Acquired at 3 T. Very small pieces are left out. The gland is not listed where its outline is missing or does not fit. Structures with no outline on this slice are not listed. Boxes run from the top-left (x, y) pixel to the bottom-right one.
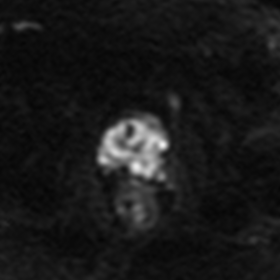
- DWI of the prostate at b = 1500 s/mm², axial slice.
- Prostate: box (93, 109) to (178, 187).
- The lesion lies in the gland on both sides of the midline: box (106, 115) to (173, 174). It occupies about 60% of the gland on this slice.